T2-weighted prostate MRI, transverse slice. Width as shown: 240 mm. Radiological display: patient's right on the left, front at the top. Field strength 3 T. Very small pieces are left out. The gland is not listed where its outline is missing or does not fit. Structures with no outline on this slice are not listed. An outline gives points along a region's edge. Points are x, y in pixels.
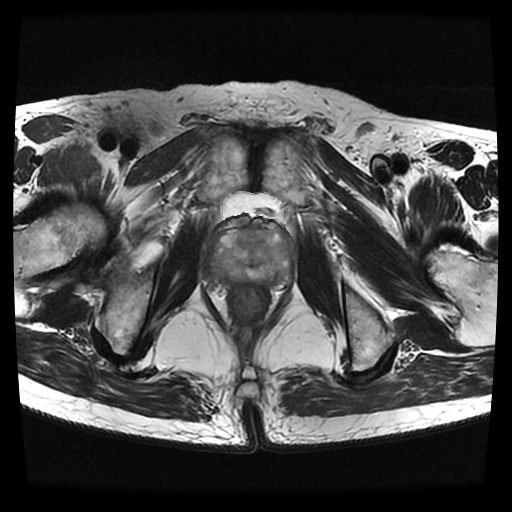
Prostate: outline 241,211 277,217 295,236 290,285 245,290 208,273 205,246 211,228. The periprostatic fat is at outline 237,190 261,191 278,197 287,207 290,229 276,218 253,212 242,212 223,218 223,198 228,192. It lies anterior to the gland. Anterior midline fat thickness: 10 mm. The lesion is in the right side of the gland, crossing the midline, in 2 parts on this slice, at outline 214,242 233,249 252,278 251,288 229,281 216,272 212,263; outline 250,225 264,225 273,229 276,232 275,247 249,252 238,249 235,244 237,232. It takes up about 35% of the gland's cross-section.